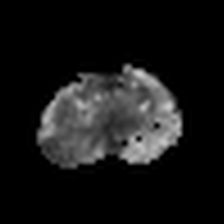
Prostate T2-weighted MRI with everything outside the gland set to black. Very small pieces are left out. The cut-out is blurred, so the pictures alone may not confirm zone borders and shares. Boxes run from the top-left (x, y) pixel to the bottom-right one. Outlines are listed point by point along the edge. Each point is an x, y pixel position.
Picture 1. The peripheral zone (PZ) is at outline 124,65 158,74 176,96 182,113 182,133 177,144 147,164 131,164 115,155 76,168 61,168 51,163 37,144 37,130 42,111 56,92 70,83 76,84 64,104 64,120 81,141 122,146 147,136 159,124 159,99 134,73 125,73.
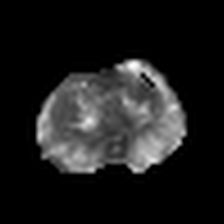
Picture 2. The peripheral zone (PZ) appears in 2 pieces: outline 125,60 148,60 168,75 169,85 186,111 186,135 181,145 163,163 153,164 143,173 135,173 124,164 108,164 93,173 60,172 42,158 37,144 37,116 42,102 53,92 52,112 60,134 83,146 125,145 143,128 159,120 164,108 163,94 143,74 125,73 116,66; outline 70,74 76,74 77,75 77,80 75,82 70,83 67,86 61,86 60,84 62,83 63,81.
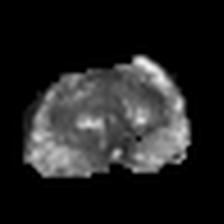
Picture 3. The peripheral zone (PZ) appears in 2 pieces: outline 136,55 158,60 177,75 191,122 191,143 181,163 167,164 156,173 135,173 113,164 108,172 90,177 43,177 24,162 23,113 38,92 57,82 59,89 51,94 46,111 60,138 71,145 126,146 161,127 168,120 168,108 149,75 133,68; box (59, 73) to (72, 82).
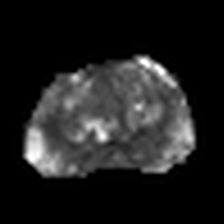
Picture 4. The peripheral zone (PZ) is at outline 136,55 158,60 182,81 195,120 195,149 186,162 176,164 165,173 144,173 134,168 103,168 85,177 43,177 38,173 24,158 23,127 41,98 42,88 53,82 57,74 62,75 59,90 46,113 43,126 62,145 83,155 122,155 134,146 163,143 173,118 172,102 167,88 153,74 133,63.
{"central gland": "about 50% of the outlined gland", "peripheral zone": "about 50% of the outlined gland"}